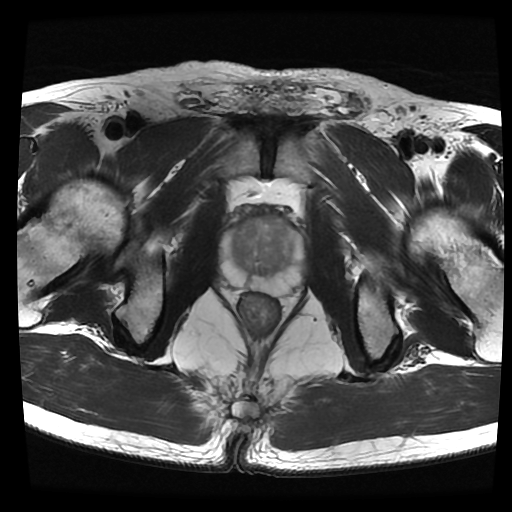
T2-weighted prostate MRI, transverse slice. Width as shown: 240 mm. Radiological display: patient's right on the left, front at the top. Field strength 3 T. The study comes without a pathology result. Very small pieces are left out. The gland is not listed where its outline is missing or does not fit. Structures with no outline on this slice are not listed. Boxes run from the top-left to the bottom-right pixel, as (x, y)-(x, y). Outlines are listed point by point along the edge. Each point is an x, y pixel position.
Findings: Level: mid-gland. Prostate: box (217, 203)-(314, 299). Position of the central gland: box (232, 213)-(294, 274). Periprostatic fat: outline (247, 173) (304, 179) (309, 188) (308, 219) (291, 207) (272, 201) (246, 203) (228, 210) (225, 179). It is outlined anterior to the prostate. Anterior midline fat thickness: 11 mm. No lesion is outlined on this slice. The gland measures 45 mm transverse by 45 mm anteroposterior on this slice.